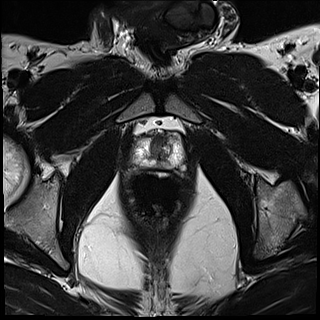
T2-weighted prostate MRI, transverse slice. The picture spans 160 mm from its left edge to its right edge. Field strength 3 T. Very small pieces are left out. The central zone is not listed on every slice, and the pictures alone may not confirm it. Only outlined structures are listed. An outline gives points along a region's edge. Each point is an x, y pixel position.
The peripheral zone lies on both sides: on the right at outline 146,136 150,137 149,152 156,163 151,168 140,168 132,163 132,153 136,143; on the left at outline 174,134 184,140 184,157 178,167 170,170 170,158 173,153 172,138. Position of the transition zone: outline 159,139 167,139 172,144 166,159 154,159 150,152 151,143. Position of the anterior fibromuscular stroma: outline 155,135 165,135 168,138 154,139 153,137. The gland measures 26 mm transverse by 18 mm anteroposterior on this slice. The transition zone makes up about 25% of the gland's cross-section. The peripheral zone has higher T2 signal than the transition zone.